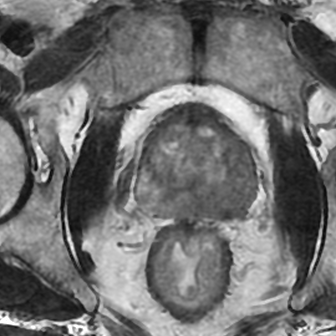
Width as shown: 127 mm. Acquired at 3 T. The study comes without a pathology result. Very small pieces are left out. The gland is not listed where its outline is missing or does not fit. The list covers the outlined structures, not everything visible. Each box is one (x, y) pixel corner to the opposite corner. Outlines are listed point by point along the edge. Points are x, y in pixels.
- Prostate MRI, axial T2-weighted image.
- This slice is at the mid-gland.
- The prostate gland is at box (133, 102) to (259, 221).
- Periprostatic adipose tissue: (249, 120). It is outlined anterior to and on both sides of the prostate. In the midline the fat in front of the gland is 7 mm thick.
- The lesion lies in the left posterior gland, crossing the midline: outline 226,135 238,138 256,162 257,191 245,211 230,218 157,216 152,206 159,200 222,178. Size on this slice: 43 x 26 mm. It occupies about 35% of the gland on this slice. It is mildly hypointense to the adjacent prostate tissue.
- On this slice the prostate is 47 mm wide and 45 mm front to back.